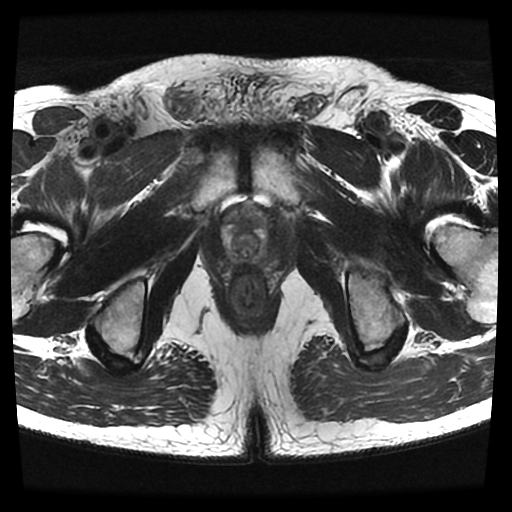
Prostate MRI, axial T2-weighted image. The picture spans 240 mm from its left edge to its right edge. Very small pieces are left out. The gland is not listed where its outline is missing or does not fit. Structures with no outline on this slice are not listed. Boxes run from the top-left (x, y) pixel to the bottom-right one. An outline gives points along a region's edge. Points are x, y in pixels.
This slice is at the apex. Position of the prostate: box (219, 203) to (268, 264). The periprostatic adipose tissue is at outline 230,193 268,194 273,199 273,207 263,207 253,201 248,200 233,206 224,212 219,212 219,203. It is outlined anterior to the prostate. This slice has no outlined lesion.